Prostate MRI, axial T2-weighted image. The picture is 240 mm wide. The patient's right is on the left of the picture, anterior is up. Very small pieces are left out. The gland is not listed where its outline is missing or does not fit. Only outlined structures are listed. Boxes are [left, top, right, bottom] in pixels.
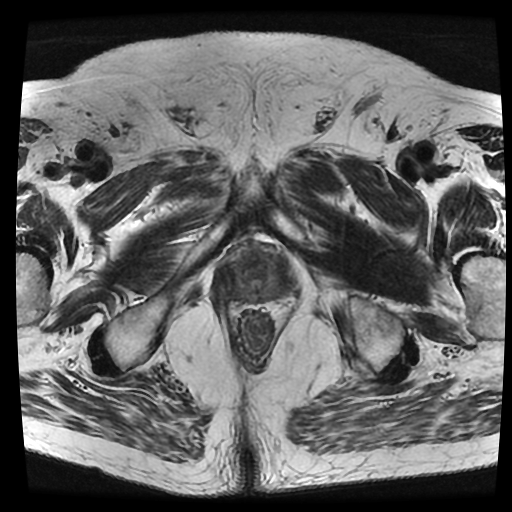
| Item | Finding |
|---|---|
| Level | apex |
| Prostate | box [228, 248, 287, 303] |
| Lesion | none outlined |